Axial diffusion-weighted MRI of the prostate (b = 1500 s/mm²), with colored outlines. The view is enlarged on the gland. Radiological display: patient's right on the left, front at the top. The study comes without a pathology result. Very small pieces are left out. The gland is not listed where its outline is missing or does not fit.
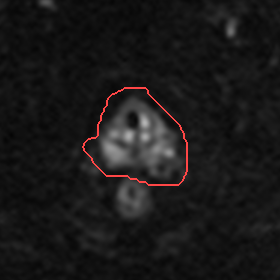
Outlined in red: the prostate.